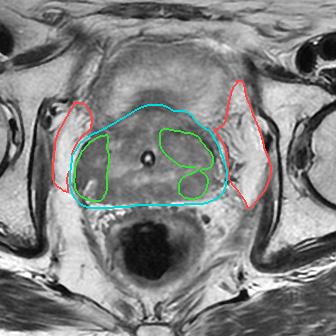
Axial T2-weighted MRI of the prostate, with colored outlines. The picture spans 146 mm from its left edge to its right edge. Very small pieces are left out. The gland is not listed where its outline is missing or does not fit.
Outlined in red: the periprostatic fat. Cyan: the prostate gland. Green: a lesion in the gland on both sides of the midline, in 2 parts on this slice.